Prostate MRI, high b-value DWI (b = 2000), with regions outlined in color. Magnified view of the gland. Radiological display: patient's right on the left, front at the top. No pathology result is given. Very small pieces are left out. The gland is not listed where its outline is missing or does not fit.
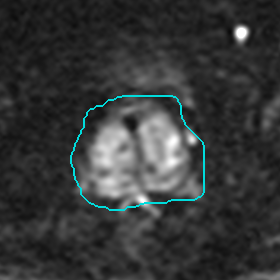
{"cyan": "prostate gland"}